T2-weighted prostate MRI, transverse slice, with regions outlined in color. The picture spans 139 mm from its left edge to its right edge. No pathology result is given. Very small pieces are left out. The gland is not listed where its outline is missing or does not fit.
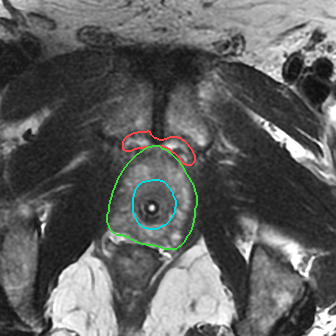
- Outlined in cyan: the central gland.
- Red: the periprostatic fat.
- The green line outlines the prostate.
This slice is at the apex. On this slice the prostate is 36 mm wide and 42 mm front to back.